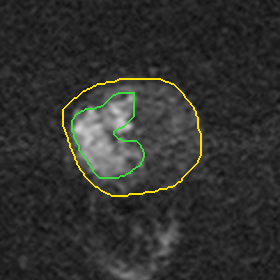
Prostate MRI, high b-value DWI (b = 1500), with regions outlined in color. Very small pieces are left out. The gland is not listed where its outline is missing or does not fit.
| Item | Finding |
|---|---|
| Yellow | prostate |
| Green | a lesion in the right side of the gland |
Relative to the tissue around it, the lesion is markedly hyperintense.